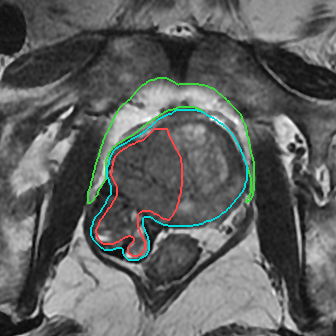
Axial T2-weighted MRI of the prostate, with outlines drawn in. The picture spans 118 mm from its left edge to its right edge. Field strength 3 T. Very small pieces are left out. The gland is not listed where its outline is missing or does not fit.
{"green": "periprostatic adipose tissue", "cyan": "prostate", "red": "a lesion in the right side of the gland"}